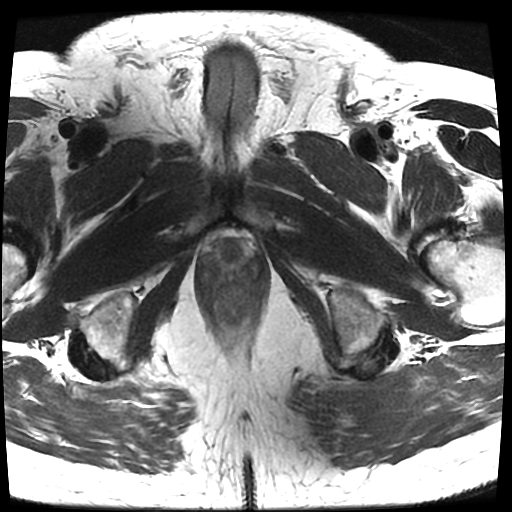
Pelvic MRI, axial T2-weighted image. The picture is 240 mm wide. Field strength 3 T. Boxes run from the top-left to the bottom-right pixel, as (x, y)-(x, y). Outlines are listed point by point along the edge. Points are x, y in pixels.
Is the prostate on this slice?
The prostate is not on this slice. The slice is inferior to the prostate apex.